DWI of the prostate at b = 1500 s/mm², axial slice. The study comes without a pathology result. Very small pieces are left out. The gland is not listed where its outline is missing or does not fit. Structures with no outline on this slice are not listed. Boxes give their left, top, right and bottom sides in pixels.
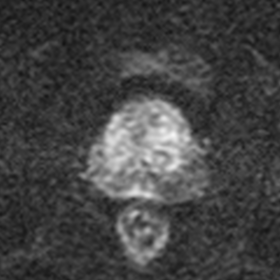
Position of the prostate gland: box left=81, top=95, right=214, bottom=202. This slice has no outlined lesion.